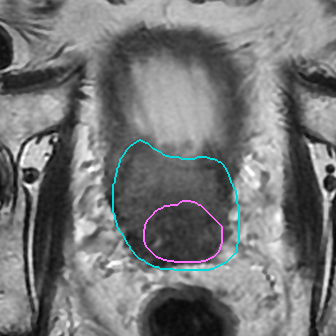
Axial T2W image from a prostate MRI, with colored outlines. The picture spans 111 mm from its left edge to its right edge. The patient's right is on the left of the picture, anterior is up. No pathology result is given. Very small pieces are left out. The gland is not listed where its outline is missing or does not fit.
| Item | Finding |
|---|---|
| Cyan | prostate gland |
| Magenta | a lesion in the prostate region, across the midline |
The slice passes through the prostate at the base. Relative to the tissue around it, the lesion is hypointense. On this slice the prostate is 41 mm wide and 42 mm front to back.